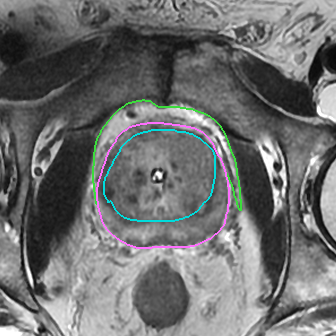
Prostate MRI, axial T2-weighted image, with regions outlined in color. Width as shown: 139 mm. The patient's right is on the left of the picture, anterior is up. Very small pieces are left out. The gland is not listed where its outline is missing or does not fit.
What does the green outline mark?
The periprostatic fat.
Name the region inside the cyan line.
The central gland.
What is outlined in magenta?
The prostate gland.
Level: mid-gland. The gland measures 54 mm transverse by 51 mm anteroposterior on this slice. About 65% of the gland's area here is central gland.